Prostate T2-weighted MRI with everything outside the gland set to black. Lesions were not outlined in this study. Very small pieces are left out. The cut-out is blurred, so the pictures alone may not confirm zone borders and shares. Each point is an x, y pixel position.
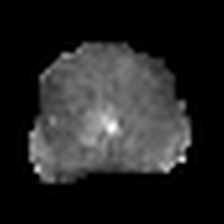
Picture 1. Peripheral zone (PZ): (52, 165).
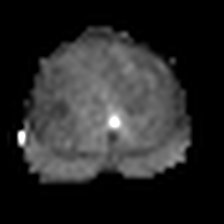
Picture 2. Position of the peripheral zone (PZ): (52, 166).
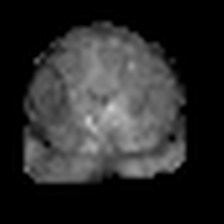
Picture 3. Position of the peripheral zone (PZ): (44, 164).
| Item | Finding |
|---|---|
| Central gland | about 75% of the outlined gland |